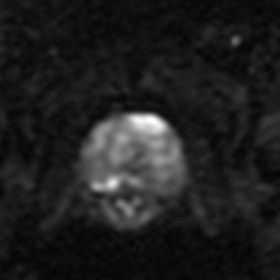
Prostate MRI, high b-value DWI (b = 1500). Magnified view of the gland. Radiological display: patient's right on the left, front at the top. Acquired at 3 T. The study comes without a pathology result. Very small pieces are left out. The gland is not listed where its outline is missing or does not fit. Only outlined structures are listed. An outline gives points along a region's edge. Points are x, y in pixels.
Position of the prostate: outline (125, 104) (154, 104) (171, 114) (187, 134) (197, 160) (197, 181) (186, 196) (159, 200) (127, 193) (108, 203) (88, 203) (73, 186) (70, 149) (79, 131) (99, 111). The lesion is in the left anterior gland, crossing the midline, at outline (137, 110) (167, 117) (175, 127) (175, 145) (160, 153) (130, 148) (123, 138) (123, 118). It is markedly hyperintense to the adjacent prostate tissue.